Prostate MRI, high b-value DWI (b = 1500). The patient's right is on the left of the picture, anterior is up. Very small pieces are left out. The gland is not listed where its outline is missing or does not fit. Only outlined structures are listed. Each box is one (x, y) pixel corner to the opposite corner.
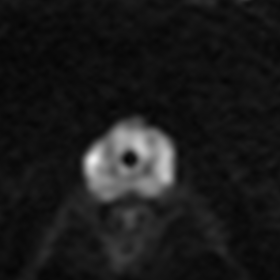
- The prostate is at box (76, 110) to (182, 205).
- Lesion 1 lies in the right side of the gland: box (79, 137) to (113, 175). It is hyperintense to the adjacent prostate tissue.
- Lesion 2 (left side of the gland): box (144, 133) to (174, 182). Relative to the tissue around it, it is hyperintense.